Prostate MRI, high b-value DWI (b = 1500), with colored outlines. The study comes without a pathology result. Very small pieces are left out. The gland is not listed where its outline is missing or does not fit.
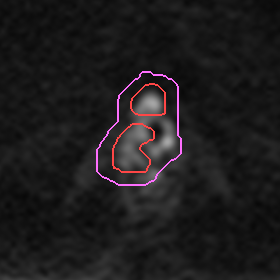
- Outlined in magenta: the prostate gland.
- The red line outlines a lesion in the right side of the gland, crossing the midline, in 2 parts on this slice.
Relative to the tissue around it, the lesion is markedly hyperintense.